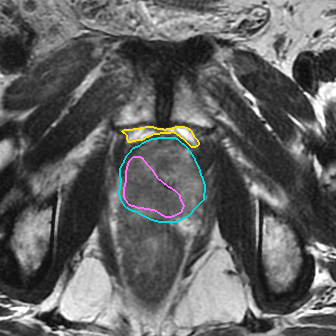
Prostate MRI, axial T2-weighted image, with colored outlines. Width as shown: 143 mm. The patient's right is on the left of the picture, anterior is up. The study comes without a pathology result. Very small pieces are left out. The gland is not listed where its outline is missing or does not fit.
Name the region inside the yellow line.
The periprostatic fat.
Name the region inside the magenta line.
A lesion in the right side of the gland, crossing the midline.
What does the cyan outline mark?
The prostate gland.
The slice passes through the prostate at the apex. The lesion is mildly hypointense to the adjacent prostate tissue.